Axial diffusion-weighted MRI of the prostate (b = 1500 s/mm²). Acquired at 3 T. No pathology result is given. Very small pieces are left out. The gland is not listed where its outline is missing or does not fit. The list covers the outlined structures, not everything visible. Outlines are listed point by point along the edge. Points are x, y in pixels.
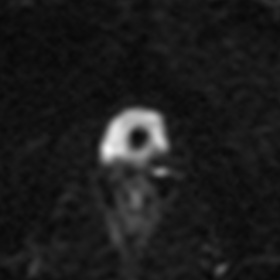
{"prostate": "outline 121,95 146,95 177,116 192,144 186,163 150,177 134,177 89,162 89,130 96,116", "lesion": "gland on both sides of the midline, in 2 parts on this slice; outline 115,115 128,115 137,123 137,139 126,159 104,163 96,155 96,133; outline 145,112 159,112 167,120 171,128 171,147 167,152 151,149 140,135 140,120; about 40% of the gland's cross-section; markedly hyperintense to the adjacent tissue"}